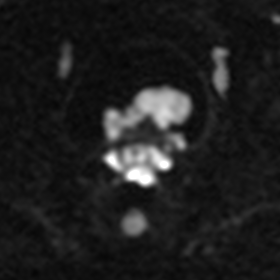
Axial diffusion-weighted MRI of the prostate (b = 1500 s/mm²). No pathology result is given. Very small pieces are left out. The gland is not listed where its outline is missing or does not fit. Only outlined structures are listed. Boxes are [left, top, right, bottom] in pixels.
{"prostate": "box [96, 80, 198, 202]", "lesion": "gland on both sides of the midline, in 2 parts on this slice; box [96, 80, 198, 139]; box [120, 154, 182, 196]; about 65% of the gland's cross-section"}